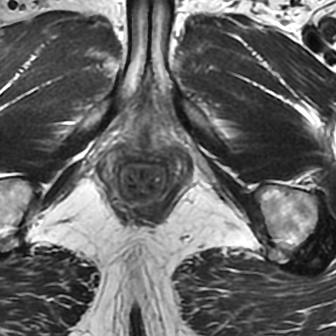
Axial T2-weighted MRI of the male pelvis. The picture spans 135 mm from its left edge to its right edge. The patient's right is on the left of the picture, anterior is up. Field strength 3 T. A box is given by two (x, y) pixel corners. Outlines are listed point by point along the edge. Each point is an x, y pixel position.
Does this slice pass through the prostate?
No. The slice is inferior to the prostate apex.